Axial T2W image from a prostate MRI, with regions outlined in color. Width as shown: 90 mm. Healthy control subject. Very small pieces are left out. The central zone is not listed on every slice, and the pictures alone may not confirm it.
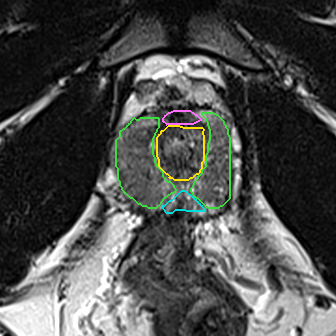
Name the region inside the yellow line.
The transition zone.
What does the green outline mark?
The peripheral zone.
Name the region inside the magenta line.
The anterior fibromuscular stroma (AFMS).
The gland measures 31 mm transverse by 28 mm anteroposterior on this slice.